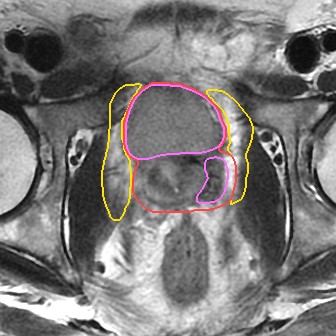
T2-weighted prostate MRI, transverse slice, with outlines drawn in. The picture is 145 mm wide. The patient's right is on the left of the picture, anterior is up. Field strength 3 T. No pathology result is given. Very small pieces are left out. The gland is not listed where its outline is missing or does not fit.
Outlined in yellow: the periprostatic fat. The red line outlines the prostate gland. Outlined in magenta: a lesion in the gland on both sides of the midline, in 2 parts on this slice.
This slice is at the mid-gland.